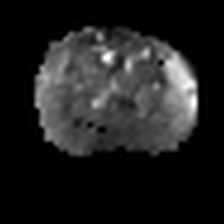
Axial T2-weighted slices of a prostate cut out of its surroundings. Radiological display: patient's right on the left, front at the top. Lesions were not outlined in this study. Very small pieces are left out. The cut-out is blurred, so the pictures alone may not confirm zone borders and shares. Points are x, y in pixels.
Picture 1. Peripheral zone (PZ): (177, 118).
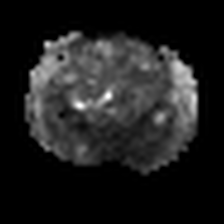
Picture 2. The peripheral zone (PZ) is at (151, 147).
{"gland": "largest cross-section on picture 2", "central gland": "about 50% of the outlined gland"}